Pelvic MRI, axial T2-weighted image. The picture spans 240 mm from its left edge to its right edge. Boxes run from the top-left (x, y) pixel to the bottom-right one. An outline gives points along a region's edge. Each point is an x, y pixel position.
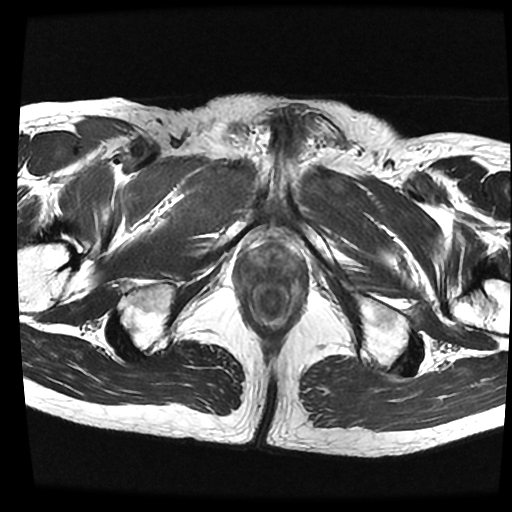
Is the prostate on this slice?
No. The slice lies below the apex of the gland.